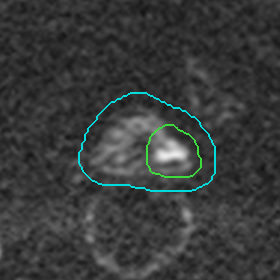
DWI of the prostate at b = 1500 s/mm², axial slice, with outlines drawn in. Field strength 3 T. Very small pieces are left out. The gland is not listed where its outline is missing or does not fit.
Outlined in cyan: the prostate. Outlined in green: a lesion in the left side of the gland.
The lesion is hyperintense to the adjacent prostate tissue.